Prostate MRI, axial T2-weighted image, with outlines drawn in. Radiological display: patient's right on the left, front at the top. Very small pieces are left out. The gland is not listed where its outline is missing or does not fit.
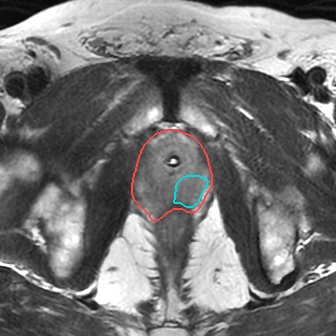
The red line outlines the prostate gland. The cyan line outlines a lesion in the left posterior gland.
The slice passes through the prostate at the apex.